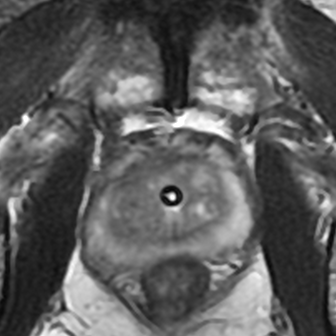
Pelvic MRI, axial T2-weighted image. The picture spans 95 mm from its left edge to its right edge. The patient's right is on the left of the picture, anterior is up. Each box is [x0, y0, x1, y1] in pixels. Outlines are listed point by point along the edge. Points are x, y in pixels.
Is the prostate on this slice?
Yes.
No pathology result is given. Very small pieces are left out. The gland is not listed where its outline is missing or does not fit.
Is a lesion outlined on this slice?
No.
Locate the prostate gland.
(165, 197).
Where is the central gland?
(158, 198).
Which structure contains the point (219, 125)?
The periprostatic fat.